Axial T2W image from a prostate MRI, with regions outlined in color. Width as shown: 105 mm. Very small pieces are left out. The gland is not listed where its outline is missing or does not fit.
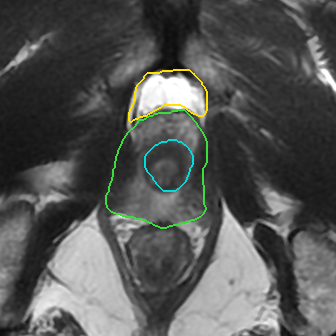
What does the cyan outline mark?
The central gland.
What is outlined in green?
The prostate.
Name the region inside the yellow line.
The periprostatic fat.